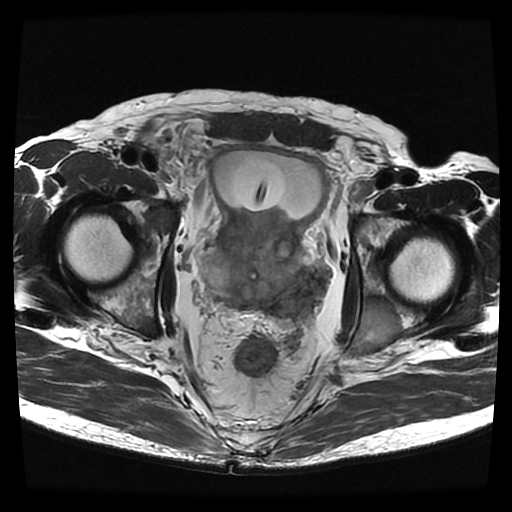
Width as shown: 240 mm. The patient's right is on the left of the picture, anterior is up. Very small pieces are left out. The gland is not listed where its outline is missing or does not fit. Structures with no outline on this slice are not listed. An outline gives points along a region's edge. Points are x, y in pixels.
Axial T2W image from a prostate MRI. Position of the prostate: outline 248,212 269,212 297,222 318,250 339,265 340,278 326,312 308,329 273,326 236,314 206,296 193,268 200,241 226,217. The central gland is at outline 241,217 294,225 304,239 304,254 269,258 228,253 220,227. The periprostatic fat appears in 2 pieces: outline 205,177 207,188 218,206 218,220 195,241 189,258 189,264 200,300 206,310 206,329 196,355 195,364 191,364 186,352 186,327 177,305 179,276 177,249 184,225 191,214 198,188; outline 334,195 343,199 350,223 351,271 338,344 311,369 316,329 328,313 330,297 340,277 339,266 318,251 311,240 311,230 321,209. It is outlined on both sides of the prostate. Fat-to-gland area ratio on this slice: about 0.6. The lesion (prostate region, mostly left of the midline): outline 249,258 280,258 302,265 325,260 336,277 323,293 317,314 307,321 283,321 236,303 231,295 234,268. It measures 51 x 30 mm. It occupies about 40% of the gland on this slice. It is mildly hypointense to the adjacent prostate tissue.